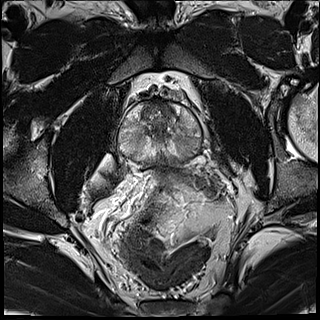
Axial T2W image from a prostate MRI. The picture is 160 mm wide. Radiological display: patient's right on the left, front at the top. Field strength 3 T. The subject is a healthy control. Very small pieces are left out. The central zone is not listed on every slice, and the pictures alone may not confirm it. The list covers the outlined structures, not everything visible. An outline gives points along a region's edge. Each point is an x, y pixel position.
The peripheral zone (PZ) lies on both sides: on the right at outline 142,103 142,126 155,142 155,148 144,161 133,161 123,157 118,146 118,133 126,114; on the left at outline 167,102 186,108 201,125 204,146 192,158 181,160 167,147 167,141 178,131 178,115 174,107. Position of the transition zone: outline 147,112 164,112 176,116 177,132 166,142 157,142 150,138 146,134 142,121 142,115. Anterior fibromuscular stroma (AFMS): outline 148,100 165,102 178,115 175,116 160,110 146,111 145,104. On this slice the prostate is 43 mm wide and 32 mm front to back. The transition zone makes up about 20% of the gland's cross-section. The peripheral zone has higher T2 signal than the transition zone.